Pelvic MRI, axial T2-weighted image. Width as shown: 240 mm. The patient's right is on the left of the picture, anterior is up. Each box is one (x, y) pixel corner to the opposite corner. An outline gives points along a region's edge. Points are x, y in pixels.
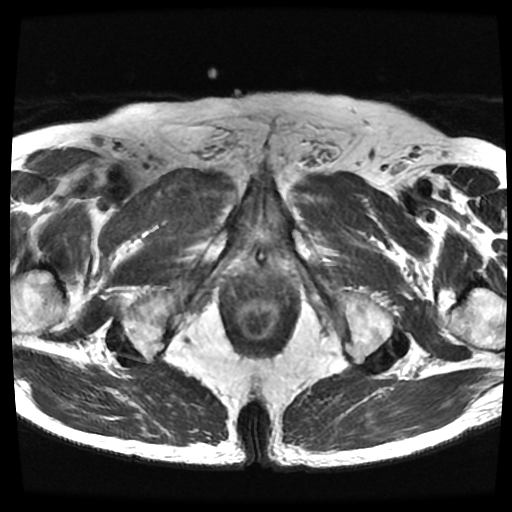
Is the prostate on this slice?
No. The slice is inferior to the prostate apex.